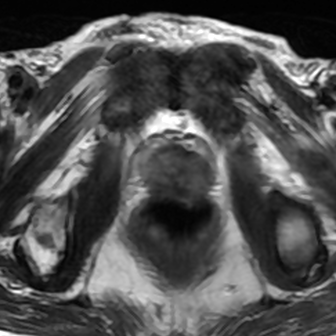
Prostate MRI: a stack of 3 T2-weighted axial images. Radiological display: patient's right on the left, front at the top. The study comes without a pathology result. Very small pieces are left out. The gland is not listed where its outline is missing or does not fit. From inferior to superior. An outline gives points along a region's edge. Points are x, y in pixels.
Picture 1, apex. Position of the periprostatic fat: outline 156,106 181,106 200,124 229,143 232,192 227,215 220,214 221,183 216,158 182,135 159,135 143,147 137,168 140,202 129,215 123,212 112,185 115,160 125,132 137,127 144,115. The lesion lies in the left side of the gland: outline 192,155 199,155 212,170 213,189 206,196 175,191 181,163.
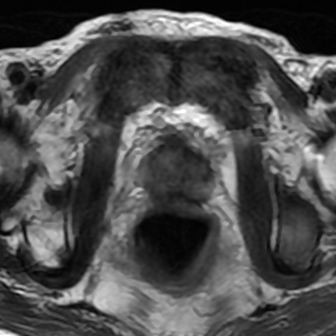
Picture 2, mid-gland. Periprostatic fat: outline 149,105 194,106 212,112 227,123 235,141 236,202 230,202 206,157 176,131 168,130 138,152 129,194 108,222 106,209 111,196 112,159 119,145 123,120 132,111. The lesion is in the left side of the gland, at outline 184,148 188,148 187,151 191,158 209,174 209,178 200,184 189,185 180,189 180,156.
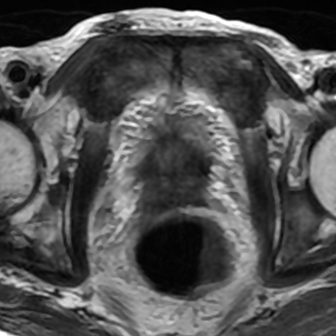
Picture 3. Periprostatic fat: outline 160,95 198,97 230,123 238,137 256,212 244,220 218,211 214,197 223,179 220,162 194,133 170,126 159,130 137,154 130,170 136,205 124,230 110,245 95,247 84,230 96,200 112,181 111,124 120,112. The lesion is in the left anterior gland, at outline 189,154 208,157 213,162 213,175 182,170.
- The gland's cross-section is largest on picture 3.
- The lesion: left side of the gland, outlined on pictures 1 to 3, largest on picture 1.